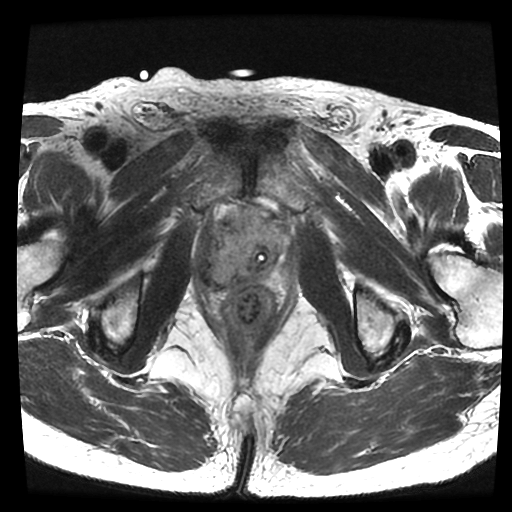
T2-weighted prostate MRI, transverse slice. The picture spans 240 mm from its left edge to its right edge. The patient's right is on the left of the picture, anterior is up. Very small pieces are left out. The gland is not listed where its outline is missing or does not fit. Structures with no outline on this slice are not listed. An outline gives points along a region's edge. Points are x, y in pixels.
This slice is at the mid-gland. Prostate: outline 245,206 268,211 291,235 290,248 260,281 222,289 209,276 210,231 223,215. Position of the periprostatic fat: outline 254,196 271,197 278,202 279,209 273,210 255,205 240,206 212,220 212,210 217,203 239,197. It lies anterior to the gland. The lesion (gland on both sides of the midline): outline 240,210 266,213 285,235 285,244 275,262 264,250 257,254 256,262 266,266 257,276 222,285 213,274 214,235 222,217. Size on this slice: 39 x 32 mm. It occupies about 80% of the gland on this slice. The gland measures 38 mm transverse by 38 mm anteroposterior on this slice.